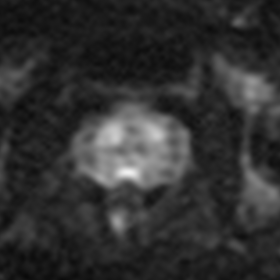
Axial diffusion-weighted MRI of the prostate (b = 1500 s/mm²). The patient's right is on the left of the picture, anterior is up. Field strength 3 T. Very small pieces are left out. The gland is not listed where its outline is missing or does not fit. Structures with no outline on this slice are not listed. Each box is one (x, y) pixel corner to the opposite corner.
Prostate: box (68, 95) to (194, 199). This slice has no outlined lesion.